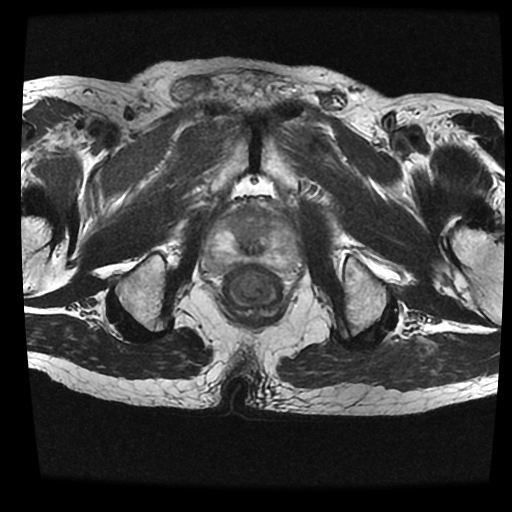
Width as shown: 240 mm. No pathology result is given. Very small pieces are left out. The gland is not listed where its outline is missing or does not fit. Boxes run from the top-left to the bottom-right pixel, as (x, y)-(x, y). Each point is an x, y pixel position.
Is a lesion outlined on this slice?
Yes, one.
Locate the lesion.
Box (239, 208)-(261, 232).
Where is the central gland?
Box (229, 205)-(275, 257).
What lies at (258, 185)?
The periprostatic adipose tissue.
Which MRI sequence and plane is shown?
Axial T2W image from a prostate MRI.
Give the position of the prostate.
Box (206, 201)-(299, 272).
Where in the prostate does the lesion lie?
In the right anterior central gland, crossing the midline.